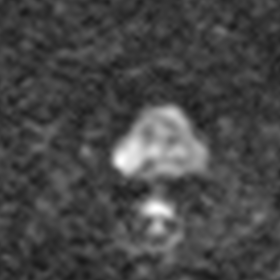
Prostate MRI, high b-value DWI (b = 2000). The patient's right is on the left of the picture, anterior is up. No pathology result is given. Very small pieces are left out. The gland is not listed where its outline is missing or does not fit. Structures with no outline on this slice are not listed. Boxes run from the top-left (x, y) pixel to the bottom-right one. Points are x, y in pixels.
{"prostate": "box (106, 103) to (209, 181)", "lesion": "right side of the gland; (133, 150); hyperintense to the adjacent tissue"}